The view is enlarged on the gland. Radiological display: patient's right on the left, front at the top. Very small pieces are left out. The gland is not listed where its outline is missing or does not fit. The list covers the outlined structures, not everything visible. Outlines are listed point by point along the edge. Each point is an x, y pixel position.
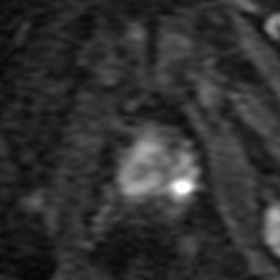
Axial diffusion-weighted MRI of the prostate (b = 1500 s/mm²). The prostate gland is at outline (159, 112) (197, 120) (220, 146) (215, 198) (206, 213) (155, 216) (115, 201) (108, 186) (108, 157) (122, 142) (131, 116). The lesion lies in the left posterior gland: outline (170, 170) (189, 170) (199, 177) (205, 188) (204, 201) (170, 202) (162, 194) (162, 178). It is hyperintense to the adjacent prostate tissue.